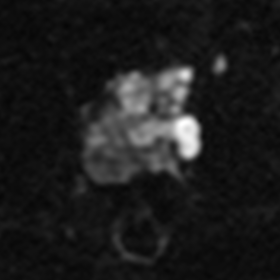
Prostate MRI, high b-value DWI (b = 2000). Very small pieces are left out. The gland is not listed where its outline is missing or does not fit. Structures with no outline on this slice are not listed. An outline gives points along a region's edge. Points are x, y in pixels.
The lesion is in the prostate region, left of the midline, at outline 178,110 201,120 201,134 209,148 202,165 170,160 163,144 146,133 152,116.